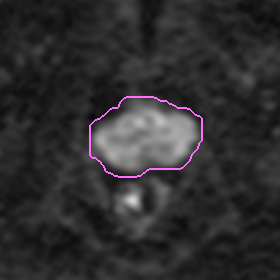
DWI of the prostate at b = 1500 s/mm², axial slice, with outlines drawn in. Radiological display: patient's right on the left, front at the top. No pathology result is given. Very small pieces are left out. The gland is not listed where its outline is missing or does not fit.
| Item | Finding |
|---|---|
| Magenta | prostate gland |